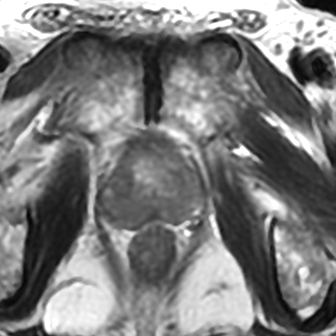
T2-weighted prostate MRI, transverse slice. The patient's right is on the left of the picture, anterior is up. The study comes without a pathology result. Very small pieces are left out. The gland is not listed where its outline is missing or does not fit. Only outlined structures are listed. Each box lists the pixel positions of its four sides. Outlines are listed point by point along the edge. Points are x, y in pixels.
Level: mid-gland. The prostate is at box left=97, top=133, right=203, bottom=229. Position of the periprostatic adipose tissue: outline (130, 114) (147, 119) (178, 117) (198, 135) (216, 171) (219, 219) (213, 231) (207, 224) (207, 205) (200, 178) (182, 148) (170, 138) (144, 133) (128, 142) (102, 176) (95, 196) (95, 231) (93, 236) (86, 234) (86, 165) (93, 144) (107, 123). It lies anterior to and on both sides of the gland. The lesion is in the right posterior gland, crossing the midline, at box left=105, top=166, right=179, bottom=222. It occupies about 35% of the gland on this slice. Relative to the tissue around it, it is mildly hypointense.